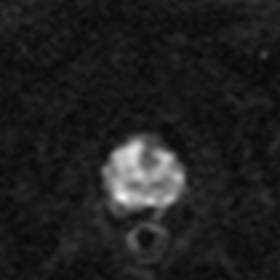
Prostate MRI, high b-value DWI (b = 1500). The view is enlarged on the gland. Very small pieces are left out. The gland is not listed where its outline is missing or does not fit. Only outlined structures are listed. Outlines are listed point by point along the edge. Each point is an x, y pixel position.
Prostate gland: outline 140,127 162,130 179,144 195,182 191,195 169,214 118,220 102,207 95,187 95,160 111,137. The lesion lies in the right side of the gland: outline 123,139 148,141 142,178 130,182 151,193 151,207 141,214 121,214 105,195 101,172 105,156. It occupies about 40% of the gland on this slice. Relative to the tissue around it, it is hyperintense.